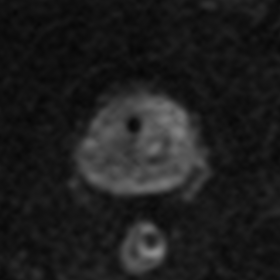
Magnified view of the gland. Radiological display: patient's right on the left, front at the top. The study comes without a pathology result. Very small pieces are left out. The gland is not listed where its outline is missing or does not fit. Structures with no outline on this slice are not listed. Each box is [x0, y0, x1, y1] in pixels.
{"study": "DWI of the prostate at b = 1500 s/mm², axial slice", "prostate": "box [72, 78, 208, 201]", "lesion": "none outlined"}